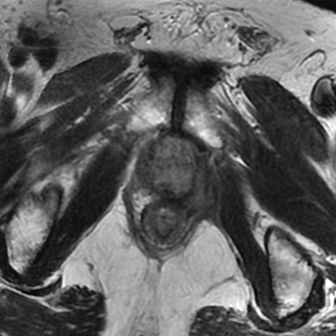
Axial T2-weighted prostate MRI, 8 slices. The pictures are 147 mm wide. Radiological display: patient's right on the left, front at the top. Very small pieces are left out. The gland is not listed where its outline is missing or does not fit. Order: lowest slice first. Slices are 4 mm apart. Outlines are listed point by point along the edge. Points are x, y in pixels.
Picture 1, apex. The prostate is at outline 167,132 193,136 213,155 223,186 218,224 197,225 136,190 139,151. The lesion is in the left side of the gland, at outline 201,152 209,158 217,186 217,212 213,218 199,217 185,202.
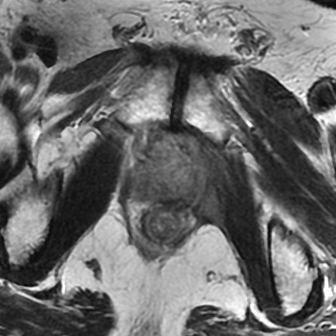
Picture 2, apex. Prostate: outline 159,128 192,130 216,142 231,191 225,227 208,227 184,210 122,198 127,165 142,142. The lesion lies in the left side of the gland: outline 189,137 205,142 214,155 226,203 223,221 213,221 198,213 183,200 193,170 187,149.
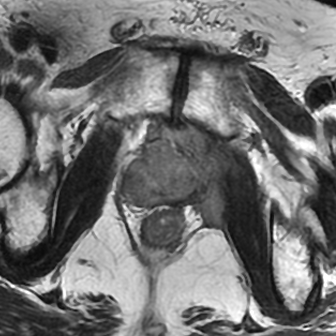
Picture 3, mid-gland. The prostate is at outline 177,122 199,125 233,149 219,227 192,211 133,207 122,196 122,174 135,150 151,133. The lesion (left side of the gland): outline 186,129 197,130 216,141 225,155 222,189 212,213 202,209 196,168 175,146 177,133.
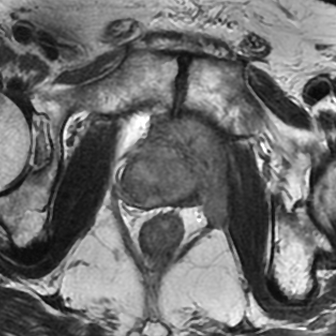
Picture 4, mid-gland. Position of the prostate: outline 185,111 217,123 233,144 237,194 224,222 210,218 195,199 138,209 115,192 116,168 130,149 155,121. The lesion is in the left side of the gland, at outline 181,115 212,123 228,142 233,187 221,216 203,205 183,156 163,133.
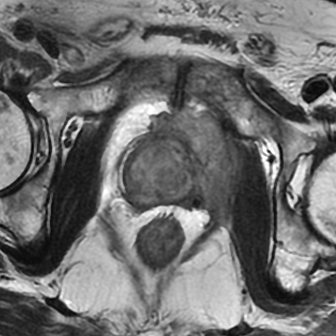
Picture 5, mid-gland. Position of the prostate: outline 185,108 210,112 226,132 231,181 223,217 203,213 194,190 181,206 167,211 129,205 119,194 126,143 153,131 166,114. The lesion is in the left side of the gland, at outline 185,112 208,117 221,133 227,176 225,198 218,210 205,203 189,158 180,143 167,132 167,123.
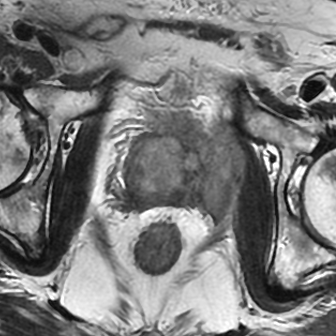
Picture 6, mid-gland. Position of the prostate: outline 168,108 189,108 208,119 214,112 229,116 250,149 248,194 227,229 207,230 190,212 133,211 118,199 114,171 129,139. The lesion lies in the left side of the gland, crossing the midline: outline 179,109 205,120 209,135 216,119 227,121 245,153 246,178 220,227 212,227 198,208 169,208 159,202 181,181 183,155 177,140 157,134 157,125.
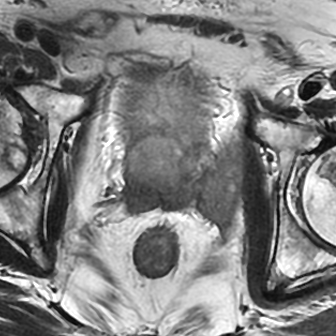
Picture 7, base. Prostate: outline 147,131 168,131 186,142 210,138 216,145 229,137 248,142 250,200 228,246 191,212 142,218 122,212 118,189 126,152 132,140. The lesion (left side of the gland, crossing the midline): outline 232,140 242,142 245,149 246,191 240,212 225,240 213,223 196,210 194,200 170,213 162,212 158,206 138,213 124,210 122,193 128,180 176,191 180,186 178,166 190,146 207,142 214,157.
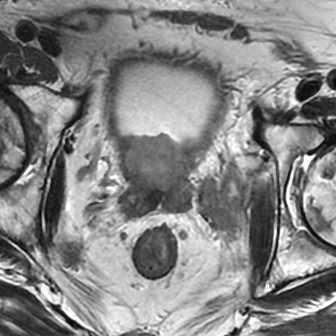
Picture 8. The lesion lies in the prostate region, mostly left of the midline, in 2 parts on this slice: outline 180,176 191,188 191,206 187,212 165,214 153,207 140,215 129,215 121,209 120,196 127,186 163,189 172,186; outline 223,163 240,172 246,193 243,223 235,232 217,229 197,204 200,177 217,172.
- Prostate: 61 mm transverse, 54 mm anteroposterior, 32 mm craniocaudal; outlined volume about 51 mL.
- The lesion: left side of the gland, crossing the midline, outlined on pictures 1 to 8, about 23 mL; mildly hypointense to the adjacent tissue on picture 6.
- Outlined periprostatic fat: about 11 mL, or 0.2 times the gland's volume.